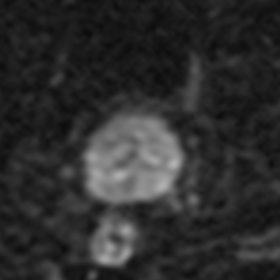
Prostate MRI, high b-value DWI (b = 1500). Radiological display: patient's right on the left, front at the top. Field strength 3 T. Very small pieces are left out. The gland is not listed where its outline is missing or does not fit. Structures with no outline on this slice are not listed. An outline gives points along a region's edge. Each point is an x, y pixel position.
Prostate gland: outline (113, 110) (153, 110) (187, 132) (183, 182) (148, 206) (101, 203) (80, 190) (79, 133). No lesion is outlined on this slice.